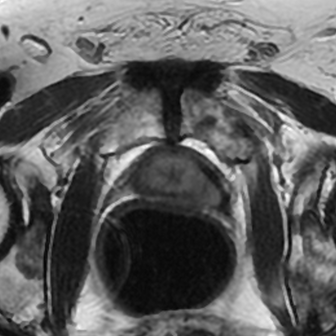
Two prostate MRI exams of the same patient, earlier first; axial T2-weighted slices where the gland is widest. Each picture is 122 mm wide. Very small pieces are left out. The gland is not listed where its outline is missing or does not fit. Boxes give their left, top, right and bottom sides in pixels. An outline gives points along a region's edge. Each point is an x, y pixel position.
The prostate is at box left=121, top=144, right=235, bottom=219.
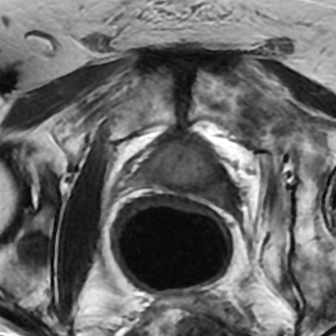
Position of the prostate: outline (176, 128) (193, 130) (210, 140) (217, 158) (237, 181) (240, 214) (245, 221) (234, 221) (220, 209) (180, 191) (117, 193) (123, 177) (132, 172) (154, 140).
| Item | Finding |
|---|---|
| Gland cross-section | 41 x 27 mm, then 46 x 34 mm (transverse x anteroposterior) |